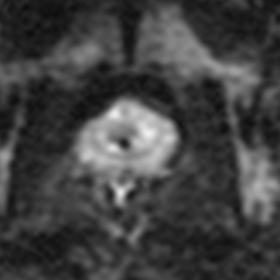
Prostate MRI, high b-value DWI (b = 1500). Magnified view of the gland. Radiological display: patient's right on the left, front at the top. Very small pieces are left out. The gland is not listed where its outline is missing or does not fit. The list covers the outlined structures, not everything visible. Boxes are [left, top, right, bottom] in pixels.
{"prostate gland": "box [75, 98, 181, 180]", "lesion": "none outlined"}